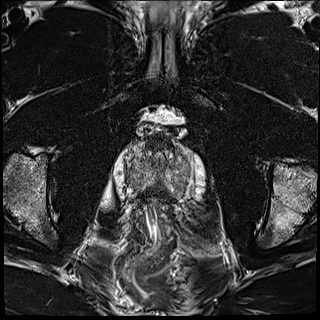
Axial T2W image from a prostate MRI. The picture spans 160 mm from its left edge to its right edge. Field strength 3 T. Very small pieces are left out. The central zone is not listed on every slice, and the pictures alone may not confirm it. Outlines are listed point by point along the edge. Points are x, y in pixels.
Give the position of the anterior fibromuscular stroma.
Outline (160, 138) (172, 141) (175, 147) (171, 150) (166, 150) (145, 146) (145, 141).
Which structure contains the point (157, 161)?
The transition zone.
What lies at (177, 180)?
The peripheral zone.